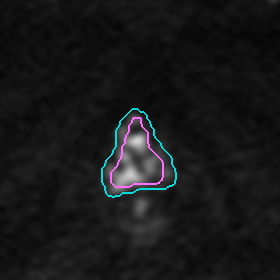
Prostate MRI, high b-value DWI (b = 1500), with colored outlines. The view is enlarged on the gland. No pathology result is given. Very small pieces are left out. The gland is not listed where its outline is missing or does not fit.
Outlines: Outlined in cyan: the prostate gland. Magenta: a lesion in the gland on both sides of the midline.